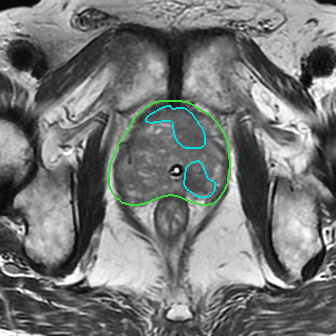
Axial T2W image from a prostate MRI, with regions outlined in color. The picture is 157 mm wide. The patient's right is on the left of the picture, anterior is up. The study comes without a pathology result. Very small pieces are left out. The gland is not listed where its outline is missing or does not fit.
The green line outlines the prostate. Outlined in cyan: a lesion in the left anterior gland, crossing the midline and a lesion in the left posterior gland.